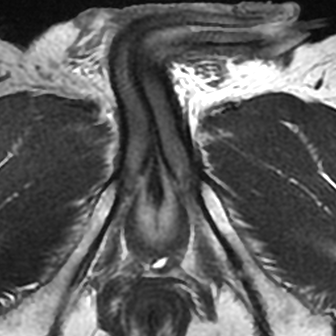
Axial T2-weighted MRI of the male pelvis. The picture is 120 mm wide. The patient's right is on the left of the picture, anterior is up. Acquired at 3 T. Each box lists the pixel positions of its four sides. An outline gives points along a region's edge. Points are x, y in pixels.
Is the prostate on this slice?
No. The slice is inferior to the prostate apex.